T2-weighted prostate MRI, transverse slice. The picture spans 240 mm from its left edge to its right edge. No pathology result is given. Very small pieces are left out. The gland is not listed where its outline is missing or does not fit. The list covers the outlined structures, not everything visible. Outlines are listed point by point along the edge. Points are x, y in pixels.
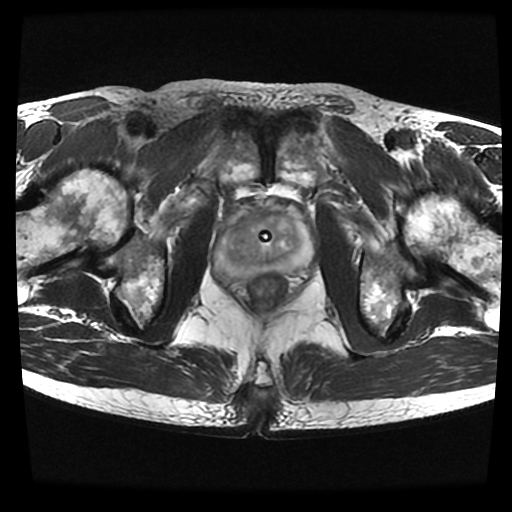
- The prostate is at outline 252,199 294,205 319,246 318,264 294,275 269,274 232,283 221,290 209,284 210,248 218,222.
- Central gland: outline 252,210 286,215 300,235 299,249 267,265 235,261 227,251 232,223.
- The periprostatic adipose tissue is at outline 246,182 299,184 306,189 309,207 301,208 277,198 245,199 233,202 233,189. It lies anterior to the gland. Anterior midline fat thickness: 7 mm. Fat-to-gland area ratio on this slice: about 0.2.
- This slice has no outlined lesion.
- On this slice the prostate is 51 mm wide and 42 mm front to back.
- The central gland makes up about 45% of the gland's cross-section.